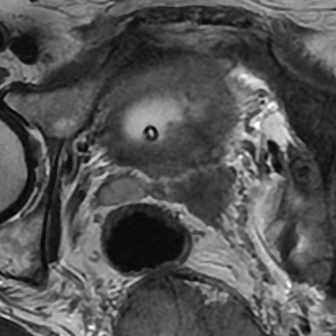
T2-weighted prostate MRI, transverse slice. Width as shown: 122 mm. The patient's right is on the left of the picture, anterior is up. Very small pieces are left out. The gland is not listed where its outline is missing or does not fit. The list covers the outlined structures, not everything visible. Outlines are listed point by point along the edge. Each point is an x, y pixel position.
{"lesion": "prostate region, left of the midline, in 2 parts on this slice; outline 206,166 226,167 238,180 236,206 220,226 205,226 163,193 169,180; outline 176,122 202,132 214,143 213,156 202,166 182,163 170,148 167,131"}